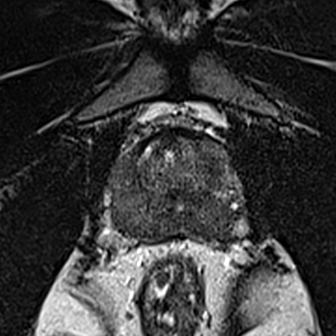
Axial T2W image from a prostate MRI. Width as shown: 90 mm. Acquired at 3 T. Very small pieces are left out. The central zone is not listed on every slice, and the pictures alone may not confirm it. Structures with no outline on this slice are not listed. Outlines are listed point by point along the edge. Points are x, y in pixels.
Peripheral zone: right part outline (137, 147) (136, 183) (160, 200) (162, 210) (162, 221) (144, 237) (121, 231) (109, 197) (109, 176) (115, 163); left part outline (205, 142) (225, 149) (239, 170) (243, 231) (235, 240) (212, 239) (194, 206) (215, 183) (215, 160). The transition zone is at outline (162, 138) (203, 146) (216, 161) (216, 187) (192, 201) (143, 191) (136, 160). Position of the anterior fibromuscular stroma: outline (163, 130) (190, 130) (200, 132) (201, 137) (196, 140) (187, 140) (176, 136) (168, 140) (144, 143) (151, 134). The transition zone makes up about 35% of the gland's cross-section.